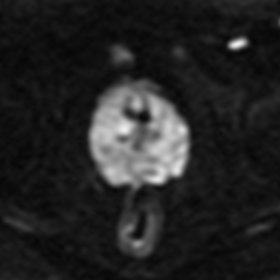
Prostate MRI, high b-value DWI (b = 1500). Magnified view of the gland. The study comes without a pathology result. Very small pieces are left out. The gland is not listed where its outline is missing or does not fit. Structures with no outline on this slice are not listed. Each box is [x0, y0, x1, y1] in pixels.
{"lesion": "prostate region, across the midline; box [94, 106, 196, 191]; markedly hyperintense to the adjacent tissue"}